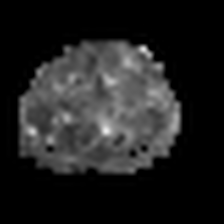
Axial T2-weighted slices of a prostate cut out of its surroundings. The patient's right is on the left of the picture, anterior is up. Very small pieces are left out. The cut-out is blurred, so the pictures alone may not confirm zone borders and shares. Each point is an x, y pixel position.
Picture 1. Peripheral zone: (63, 162).
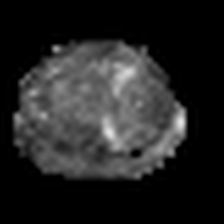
Picture 2. Position of the peripheral zone: (49, 159).
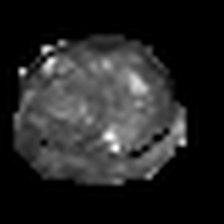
Picture 3. The peripheral zone is at (51, 163).
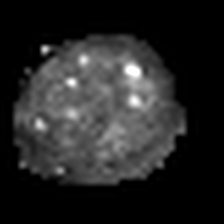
Picture 4. Position of the peripheral zone: (40, 159).
The central gland accounts for about 75% of the outlined gland volume.